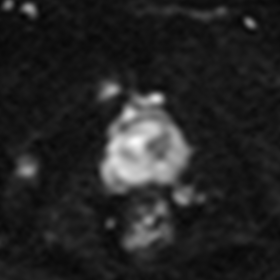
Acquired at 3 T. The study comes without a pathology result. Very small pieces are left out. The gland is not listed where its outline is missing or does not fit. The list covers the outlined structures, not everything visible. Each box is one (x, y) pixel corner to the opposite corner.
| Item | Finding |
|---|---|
| Study | Axial diffusion-weighted MRI of the prostate (b = 1500 s/mm²) |
| Prostate gland | box (92, 88) to (202, 208) |
| Lesion | right side of the gland, crossing the midline; box (102, 101) to (171, 188); about 40% of the gland's cross-section; markedly hyperintense to the adjacent tissue |